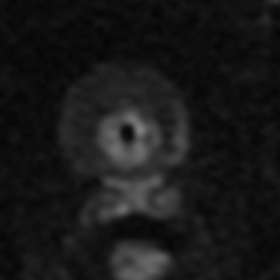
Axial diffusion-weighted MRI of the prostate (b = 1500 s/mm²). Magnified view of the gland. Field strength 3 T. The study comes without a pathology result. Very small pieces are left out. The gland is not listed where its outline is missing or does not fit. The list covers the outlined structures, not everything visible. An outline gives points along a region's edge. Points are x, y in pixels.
{"lesion": "prostate region, across the midline; outline 116,98 158,110 171,127 167,151 143,175 118,175 82,145 86,112 96,102"}